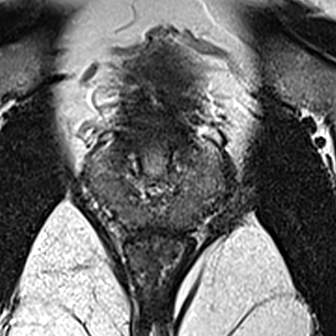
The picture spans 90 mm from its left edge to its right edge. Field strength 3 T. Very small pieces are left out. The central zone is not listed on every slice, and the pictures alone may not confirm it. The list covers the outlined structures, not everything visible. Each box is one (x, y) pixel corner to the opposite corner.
T2-weighted prostate MRI, transverse slice. Peripheral zone: right part box (93, 142) to (143, 229); left part box (171, 142) to (222, 228). The transition zone (TZ) is at box (125, 148) to (190, 200). Position of the central zone: box (137, 211) to (179, 232). Position of the anterior fibromuscular stroma: box (125, 135) to (184, 146). On this slice the prostate is 35 mm wide and 26 mm front to back.